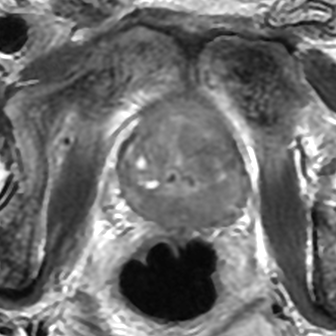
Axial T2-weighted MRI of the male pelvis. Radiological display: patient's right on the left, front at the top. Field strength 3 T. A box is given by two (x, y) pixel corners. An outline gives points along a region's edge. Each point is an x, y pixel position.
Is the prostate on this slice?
Yes.
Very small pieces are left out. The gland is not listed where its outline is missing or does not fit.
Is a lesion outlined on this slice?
Yes, one.
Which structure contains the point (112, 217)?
The periprostatic fat.
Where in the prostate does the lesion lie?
In the left side of the gland.
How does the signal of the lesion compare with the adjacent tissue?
Mildly hypointense.
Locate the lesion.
Outline (191, 114) (227, 161) (235, 189) (227, 211) (211, 223) (177, 221) (164, 215) (172, 199) (199, 185) (195, 165) (183, 147) (183, 129).
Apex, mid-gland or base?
Mid-gland.
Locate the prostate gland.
Outline (173, 101) (205, 110) (240, 170) (243, 202) (218, 227) (186, 230) (148, 218) (130, 200) (126, 154) (133, 132).